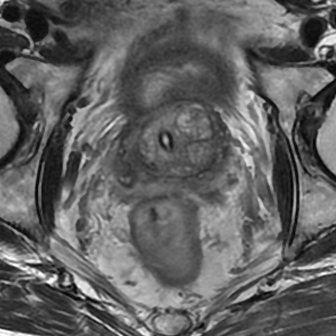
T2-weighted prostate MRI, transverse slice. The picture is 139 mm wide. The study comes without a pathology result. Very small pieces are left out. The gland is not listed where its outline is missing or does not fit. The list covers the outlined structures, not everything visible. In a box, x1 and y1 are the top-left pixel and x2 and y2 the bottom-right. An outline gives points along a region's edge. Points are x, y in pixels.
Position of the prostate: box x1=109 y1=94 x2=243 y2=203. Central gland: box x1=133 y1=103 x2=219 y2=180. Periprostatic fat, in 2 parts: outline 99,69 108,70 130,116 117,136 105,193 92,212 82,249 71,252 60,219 65,135 79,96; outline 248,72 258,94 260,108 275,154 273,168 284,220 284,233 279,236 272,235 268,224 261,215 260,188 229,111 238,85. It is outlined on both sides of the prostate. This slice has no outlined lesion. The gland measures 55 mm transverse by 45 mm anteroposterior on this slice.